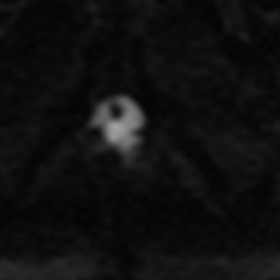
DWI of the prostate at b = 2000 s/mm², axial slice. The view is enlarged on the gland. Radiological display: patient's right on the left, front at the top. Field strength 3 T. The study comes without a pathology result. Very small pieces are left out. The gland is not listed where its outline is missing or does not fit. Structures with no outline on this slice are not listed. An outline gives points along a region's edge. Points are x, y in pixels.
Findings: Prostate gland: outline 112,88 134,88 152,107 152,134 135,171 95,156 90,134 79,129 84,112. The lesion (right side of the gland): outline 112,112 123,112 128,117 131,138 127,149 105,149 98,142 97,125. It occupies about 25% of the gland on this slice. Relative to the tissue around it, it is markedly hyperintense.